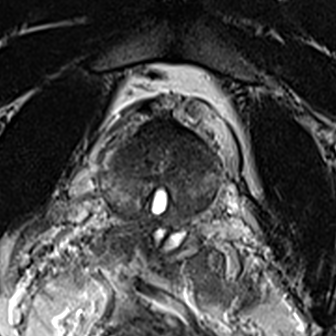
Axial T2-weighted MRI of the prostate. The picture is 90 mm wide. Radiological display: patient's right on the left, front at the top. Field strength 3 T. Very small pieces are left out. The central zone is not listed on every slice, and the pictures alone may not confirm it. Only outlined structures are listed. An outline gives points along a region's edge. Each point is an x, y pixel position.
The peripheral zone (PZ) lies on both sides: on the right at outline 118,134 127,135 117,156 119,165 152,186 136,216 119,216 98,191 102,155; on the left at outline 199,142 221,157 224,183 206,209 189,214 175,205 170,185 198,163. The transition zone is at outline 145,128 191,134 200,142 200,160 191,169 169,169 160,176 128,174 116,160 119,151. Central zone (CZ): outline 173,168 184,168 184,173 170,185 157,187 143,182 145,175 162,175. The gland measures 34 mm transverse by 24 mm anteroposterior on this slice. The peripheral zone has higher T2 signal than the transition zone.